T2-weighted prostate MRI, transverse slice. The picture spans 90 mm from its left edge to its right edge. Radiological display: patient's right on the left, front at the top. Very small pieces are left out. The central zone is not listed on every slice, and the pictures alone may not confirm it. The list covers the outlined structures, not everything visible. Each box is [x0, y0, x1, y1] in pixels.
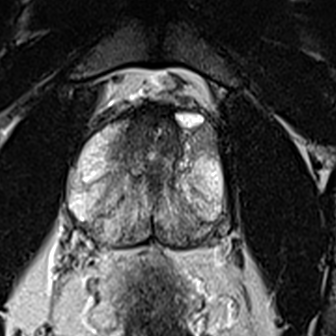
- The peripheral zone is at box [69, 113, 226, 245].
- Position of the transition zone (TZ): box [121, 118, 192, 195].
- Anterior fibromuscular stroma: box [127, 105, 176, 122].
- The gland measures 42 mm transverse by 37 mm anteroposterior on this slice.
- The peripheral zone has higher T2 signal than the transition zone.